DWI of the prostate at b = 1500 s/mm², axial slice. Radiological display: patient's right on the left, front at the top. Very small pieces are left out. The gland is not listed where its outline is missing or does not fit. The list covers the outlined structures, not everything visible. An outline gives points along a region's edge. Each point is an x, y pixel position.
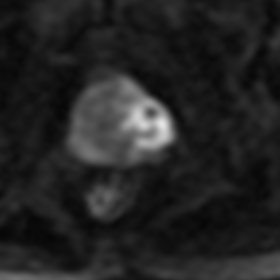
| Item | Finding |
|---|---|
| Prostate | outline 106,64 157,72 178,101 186,142 165,174 83,175 61,158 56,118 81,76 |
| Lesion | left side of the gland; outline 129,83 162,93 175,119 170,151 148,155 123,142 114,102; about 30% of the gland's cross-section; markedly hyperintense to the adjacent tissue |